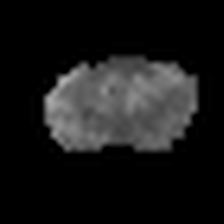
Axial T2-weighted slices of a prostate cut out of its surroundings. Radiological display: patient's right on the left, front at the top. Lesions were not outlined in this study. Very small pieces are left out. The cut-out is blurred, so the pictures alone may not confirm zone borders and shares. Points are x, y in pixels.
Picture 1. Peripheral zone: (70, 126).
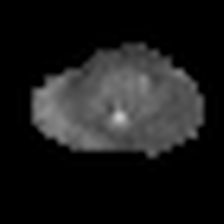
Picture 2. Peripheral zone: (51, 115).
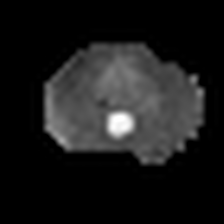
Picture 3. Position of the peripheral zone: (156, 144).
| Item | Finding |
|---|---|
| Central gland | about 55% of the outlined gland |